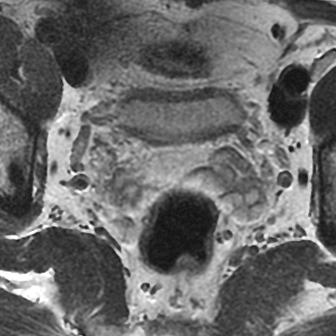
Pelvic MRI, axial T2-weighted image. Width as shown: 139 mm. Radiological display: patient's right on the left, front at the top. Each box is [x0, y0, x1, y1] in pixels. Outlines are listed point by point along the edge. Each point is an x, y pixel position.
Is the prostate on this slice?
No. The slice lies above the base of the gland.